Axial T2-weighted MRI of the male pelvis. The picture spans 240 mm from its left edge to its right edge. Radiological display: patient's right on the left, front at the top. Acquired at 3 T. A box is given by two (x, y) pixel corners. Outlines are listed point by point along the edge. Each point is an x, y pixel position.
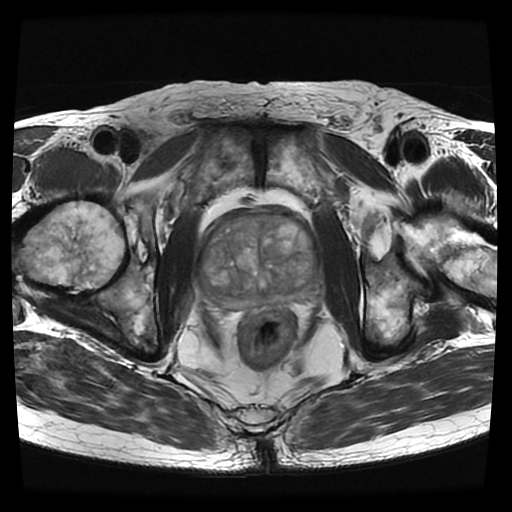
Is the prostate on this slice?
Yes.
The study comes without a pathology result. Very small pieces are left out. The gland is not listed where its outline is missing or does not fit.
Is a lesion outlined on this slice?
No.
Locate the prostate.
Outline (260, 202) (287, 203) (318, 228) (328, 258) (323, 304) (228, 311) (201, 294) (193, 253) (203, 228) (227, 211).
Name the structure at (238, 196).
The periprostatic adipose tissue.
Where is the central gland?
Outline (253, 212) (287, 216) (311, 236) (319, 267) (307, 287) (258, 302) (233, 302) (212, 292) (201, 271) (205, 243) (231, 218).